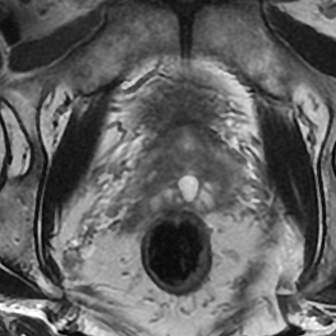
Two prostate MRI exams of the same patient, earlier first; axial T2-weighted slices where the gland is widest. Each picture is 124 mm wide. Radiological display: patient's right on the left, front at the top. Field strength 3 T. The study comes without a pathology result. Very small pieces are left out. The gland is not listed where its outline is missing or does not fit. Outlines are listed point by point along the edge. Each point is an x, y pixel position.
Position of the prostate: outline 184,121 205,121 249,163 249,205 237,216 171,212 140,229 125,226 123,192 136,161 161,132.
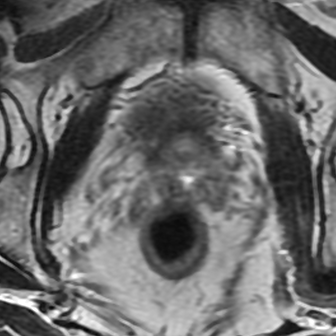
Position of the prostate: outline 184,126 222,136 232,168 226,209 146,198 141,168 147,148.
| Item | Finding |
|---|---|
| Gland cross-section | smaller; 48 x 39 mm, then 33 x 30 mm (transverse x anteroposterior) |